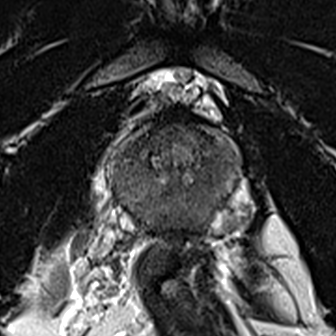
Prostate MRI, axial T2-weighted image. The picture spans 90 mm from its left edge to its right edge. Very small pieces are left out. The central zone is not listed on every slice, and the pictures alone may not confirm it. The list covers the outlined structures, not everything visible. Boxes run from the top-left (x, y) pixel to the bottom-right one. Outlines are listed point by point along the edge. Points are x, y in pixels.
- Peripheral zone (PZ): right part box (115, 132) to (171, 223); left part outline 205,126 228,139 236,151 236,184 208,221 203,221 184,199 184,188 198,180 212,165 214,149 202,129.
- The transition zone (TZ) is at box (146, 128) to (210, 182).
- Position of the anterior fibromuscular stroma (AFMS): box (150, 119) to (194, 128).
- The gland measures 33 mm transverse by 30 mm anteroposterior on this slice.
- The transition zone makes up about 30% of the gland's cross-section.